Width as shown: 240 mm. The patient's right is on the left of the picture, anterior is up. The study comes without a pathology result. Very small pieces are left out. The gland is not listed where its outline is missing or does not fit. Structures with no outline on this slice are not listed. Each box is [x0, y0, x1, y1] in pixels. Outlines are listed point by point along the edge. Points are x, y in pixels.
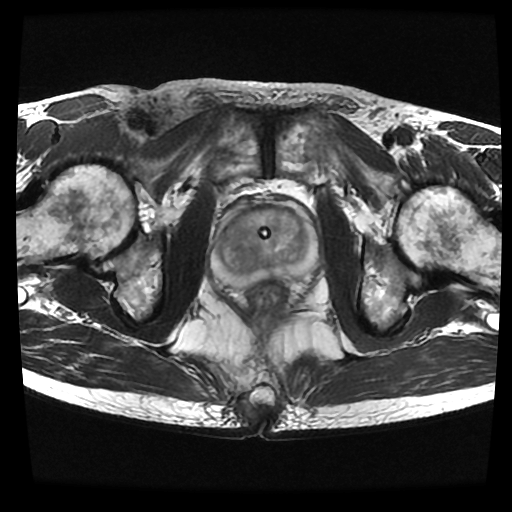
- Axial T2-weighted MRI of the prostate.
- The prostate is at box [208, 199, 324, 292].
- Central gland: box [221, 203, 306, 276].
- Position of the periprostatic adipose tissue: outline 273,175 290,175 316,190 322,197 321,217 286,196 252,196 228,204 219,234 208,242 216,193 227,180. It is outlined anterior to and on both sides of the prostate. Anterior midline fat thickness: 9 mm.
- This slice has no outlined lesion.
- On this slice the prostate is 54 mm wide and 44 mm front to back.